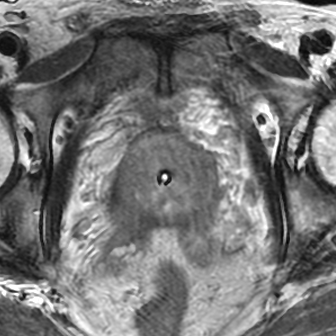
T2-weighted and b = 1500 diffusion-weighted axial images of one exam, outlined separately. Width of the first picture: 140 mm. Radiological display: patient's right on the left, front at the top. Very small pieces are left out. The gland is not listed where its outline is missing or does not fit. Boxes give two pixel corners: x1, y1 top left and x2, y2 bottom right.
T2: lesion at box x1=110 y1=199 x2=161 y2=248.
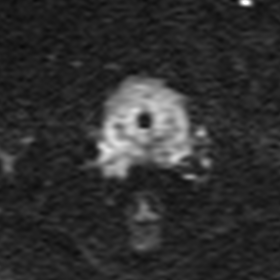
DWI: lesion at box x1=93 y1=135 x2=147 y2=172.
The lesion outlined on T2 is in the right posterior gland and measures 25 x 20 mm. The lesion outlined on DWI is in the right posterior gland.